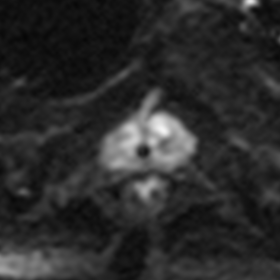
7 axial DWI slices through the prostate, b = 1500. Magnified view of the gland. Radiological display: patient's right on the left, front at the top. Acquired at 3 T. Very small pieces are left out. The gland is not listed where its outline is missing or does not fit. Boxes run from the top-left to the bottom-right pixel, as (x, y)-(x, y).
Picture 1. The prostate gland is at box (97, 105)-(205, 175). The lesion is in the left side of the gland, crossing the midline, at box (138, 115)-(186, 156).
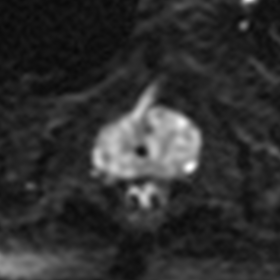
Picture 2. The prostate gland is at box (84, 105)-(205, 181).
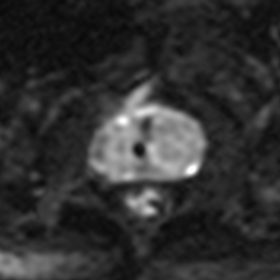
Picture 3. Prostate gland: box (87, 102)-(215, 185).
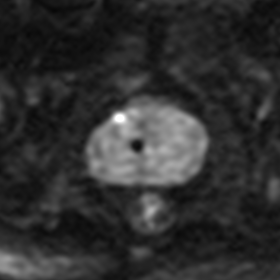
Picture 4. The prostate gland is at box (84, 89)-(211, 188).
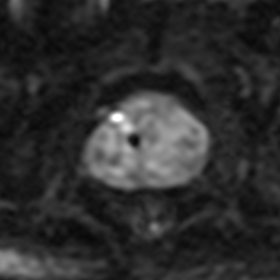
Picture 5. Position of the prostate gland: box (84, 86)-(215, 194).
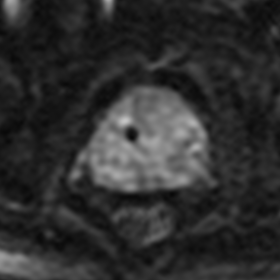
Picture 6. Prostate gland: box (78, 80)-(215, 191).
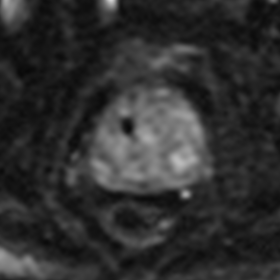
Picture 7. Position of the prostate gland: box (84, 80)-(218, 197).
Summary: The gland's cross-section is largest on picture 7. The lesion: left side of the gland, crossing the midline, outlined on picture 1; hyperintense to the adjacent tissue.